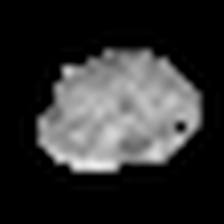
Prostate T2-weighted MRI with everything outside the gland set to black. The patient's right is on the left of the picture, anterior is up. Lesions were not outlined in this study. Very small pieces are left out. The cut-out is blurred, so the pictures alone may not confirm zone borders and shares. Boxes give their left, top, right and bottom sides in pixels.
Picture 1. Central gland: box left=48, top=49, right=185, bottom=147.
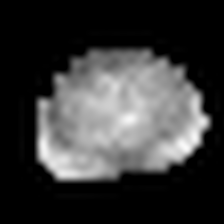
Picture 2. The central gland is at box left=54, top=49, right=192, bottom=147.
The prostate has its largest area on picture 2. About 70% of the outlined gland is central gland. About 30% of the outlined gland is peripheral zone.